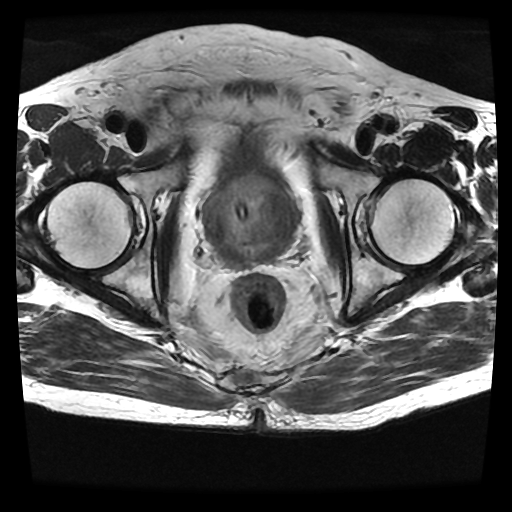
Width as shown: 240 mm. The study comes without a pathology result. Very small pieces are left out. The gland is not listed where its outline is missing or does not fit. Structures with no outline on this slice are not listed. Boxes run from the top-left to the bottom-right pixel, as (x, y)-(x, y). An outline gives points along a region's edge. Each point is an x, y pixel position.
- Axial T2-weighted MRI of the prostate.
- Prostate gland: box (199, 168)-(308, 277).
- The periprostatic adipose tissue appears in 2 pieces: outline (206, 148) (217, 150) (222, 157) (218, 176) (209, 186) (199, 214) (199, 225) (204, 234) (204, 246) (210, 266) (195, 282) (193, 299) (186, 315) (177, 316) (171, 305) (171, 275) (179, 233) (183, 183) (194, 155); outline (293, 143) (306, 150) (324, 250) (330, 265) (345, 287) (345, 304) (336, 318) (330, 302) (306, 268) (302, 264) (286, 260) (302, 240) (308, 224) (308, 212) (304, 203) (276, 164) (280, 149). It lies on both sides of the gland.
- The lesion (gland on both sides of the midline, in 2 parts on this slice): outline (208, 212) (216, 212) (221, 221) (224, 230) (222, 244) (234, 242) (244, 255) (254, 261) (253, 271) (234, 272) (223, 264) (220, 257) (221, 247) (211, 247) (206, 237) (205, 216); box (258, 193)-(303, 262). It takes up about 35% of the gland's cross-section. It is hypointense to the adjacent prostate tissue.
- On this slice the prostate is 51 mm wide and 51 mm front to back.